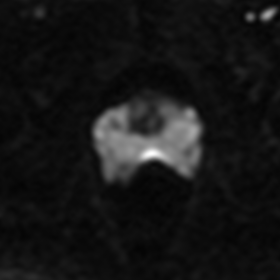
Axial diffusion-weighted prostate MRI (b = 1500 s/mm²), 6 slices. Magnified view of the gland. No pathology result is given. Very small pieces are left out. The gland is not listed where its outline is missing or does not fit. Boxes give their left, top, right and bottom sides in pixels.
Picture 1. The prostate gland is at box left=81, top=90, right=218, bottom=191. The lesion lies in the gland on both sides of the midline: box left=94, top=102, right=209, bottom=182.
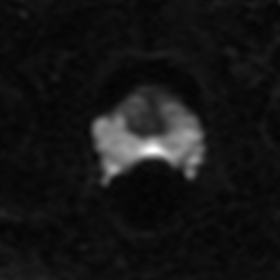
Picture 2. Prostate gland: box left=81, top=80, right=212, bottom=191. The lesion (gland on both sides of the midline): box left=91, top=93, right=202, bottom=179.
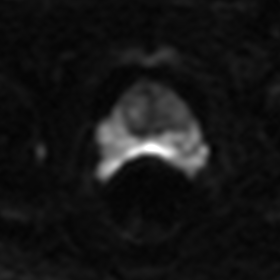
Picture 3. Prostate gland: box left=88, top=74, right=212, bottom=191. The lesion lies in the gland on both sides of the midline: box left=94, top=106, right=205, bottom=179.
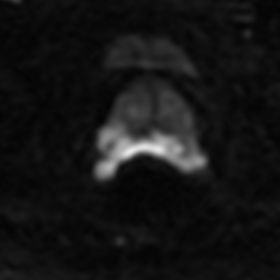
Picture 4. Prostate gland: box left=88, top=71, right=221, bottom=188. The lesion is in the posterior gland on both sides of the midline, at box left=91, top=115, right=211, bottom=176.
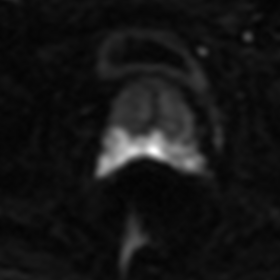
Picture 5. Prostate gland: box left=91, top=74, right=212, bottom=185. The lesion (prostate region, across the midline): box left=100, top=121, right=199, bottom=172.
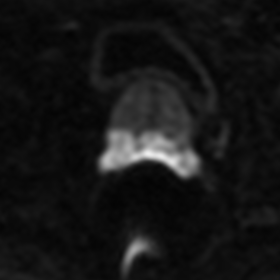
Picture 6. Prostate gland: box left=91, top=71, right=209, bottom=182. The lesion (prostate region, across the midline): box left=97, top=125, right=196, bottom=172.
The lesion is in the gland on both sides of the midline, on pictures 1 to 6.